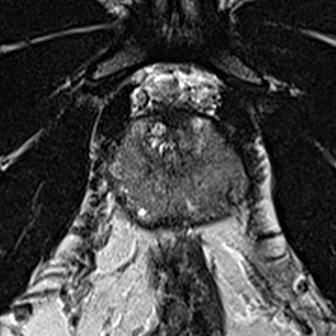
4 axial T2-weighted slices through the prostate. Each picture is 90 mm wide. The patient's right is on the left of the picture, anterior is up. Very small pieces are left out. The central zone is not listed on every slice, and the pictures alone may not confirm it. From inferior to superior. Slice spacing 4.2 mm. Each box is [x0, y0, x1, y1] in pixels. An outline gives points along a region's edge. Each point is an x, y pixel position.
Picture 1. The peripheral zone is at box [117, 123, 242, 224].
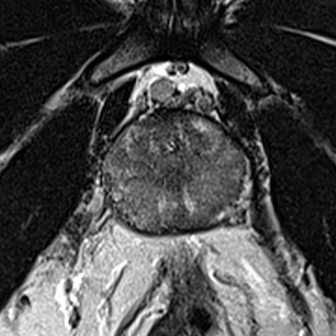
Picture 2. The peripheral zone lies on both sides: on the right at box [104, 126, 166, 227]; on the left at box [186, 119, 244, 220].
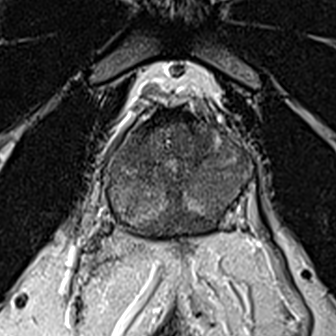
Picture 3. The peripheral zone lies on both sides: on the right at box [112, 135, 166, 227]; on the left at outline 204,125 213,127 233,147 242,151 248,162 246,178 221,216 203,214 189,205 183,194 205,174 209,164 211,148.
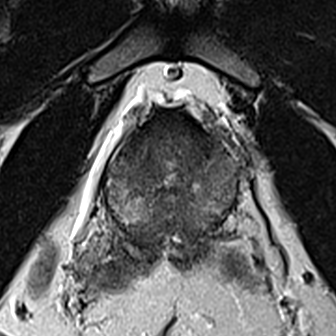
Picture 4. Central zone: box [145, 196, 207, 231].
Summary: At its widest the gland measures about 37 mm transverse by 33 mm anteroposterior. The transition zone accounts for about 25% of the outlined gland volume.